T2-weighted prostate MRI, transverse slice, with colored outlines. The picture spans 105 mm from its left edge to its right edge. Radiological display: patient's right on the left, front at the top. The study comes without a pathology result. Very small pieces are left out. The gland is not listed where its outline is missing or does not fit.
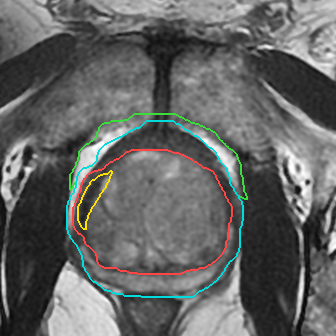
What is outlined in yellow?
A lesion in the right central gland.
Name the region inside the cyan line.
The prostate.
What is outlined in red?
The central gland.
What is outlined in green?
The periprostatic adipose tissue.
Relative to the tissue around it, the lesion is markedly hypointense. The central gland makes up about 70% of the gland's cross-section.